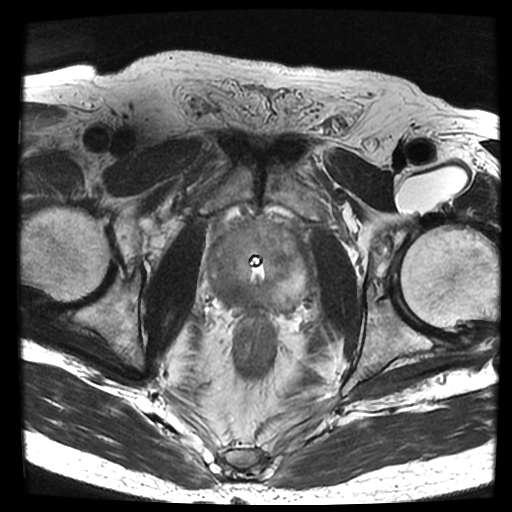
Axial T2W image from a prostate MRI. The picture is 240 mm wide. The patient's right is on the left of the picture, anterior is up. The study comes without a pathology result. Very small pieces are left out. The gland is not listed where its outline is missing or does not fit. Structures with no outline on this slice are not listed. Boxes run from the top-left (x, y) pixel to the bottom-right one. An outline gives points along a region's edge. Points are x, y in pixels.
- The prostate is at box (204, 217) to (309, 315).
- Periprostatic fat, in 2 parts: outline 238,201 243,201 244,204 252,207 255,213 245,218 231,220 216,227 216,223 224,210; outline 270,201 281,201 291,206 300,216 303,230 286,219 275,216 257,216 261,207. It is outlined anterior to the prostate. Its area is about 0.1 times that of the gland on this slice.
- The lesion is in the right side of the gland, at box (208, 222) to (263, 309). It measures 41 x 25 mm. It occupies about 30% of the gland on this slice. Relative to the tissue around it, it is mildly hypointense.
- On this slice the prostate is 49 mm wide and 46 mm front to back.